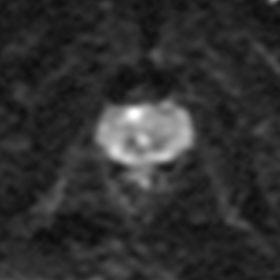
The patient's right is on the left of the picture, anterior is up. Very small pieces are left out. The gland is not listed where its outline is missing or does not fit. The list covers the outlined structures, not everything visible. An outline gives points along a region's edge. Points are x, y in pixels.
- Prostate MRI, high b-value DWI (b = 1500).
- Position of the prostate gland: outline (130, 87) (186, 103) (198, 122) (197, 145) (189, 157) (159, 168) (118, 168) (95, 157) (87, 144) (88, 113) (106, 95).
- The lesion is in the right anterior gland, crossing the midline, at outline (134, 98) (153, 103) (153, 119) (134, 128) (118, 127) (117, 110). It is hyperintense to the adjacent prostate tissue.